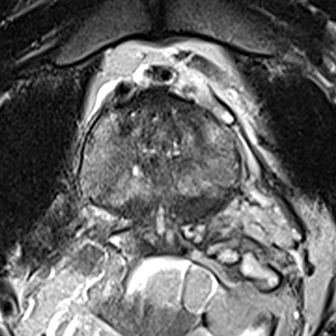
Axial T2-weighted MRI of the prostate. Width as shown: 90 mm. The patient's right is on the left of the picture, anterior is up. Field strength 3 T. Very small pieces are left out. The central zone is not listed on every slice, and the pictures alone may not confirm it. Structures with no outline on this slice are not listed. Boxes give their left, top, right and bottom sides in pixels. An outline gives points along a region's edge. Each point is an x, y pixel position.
Peripheral zone: right part box left=82, top=108, right=150, bottom=205; left part outline (197, 107) (218, 121) (237, 153) (239, 183) (223, 202) (195, 198) (181, 188) (181, 182) (209, 159) (209, 140) (194, 115). The transition zone is at box left=122, top=114, right=207, bottom=185. Position of the central zone (CZ): box left=122, top=194, right=211, bottom=224. Anterior fibromuscular stroma: box left=122, top=92, right=194, bottom=114. The gland measures 42 mm transverse by 35 mm anteroposterior on this slice. About 35% of the gland's area here is transition zone. The peripheral zone has higher T2 signal than the transition zone.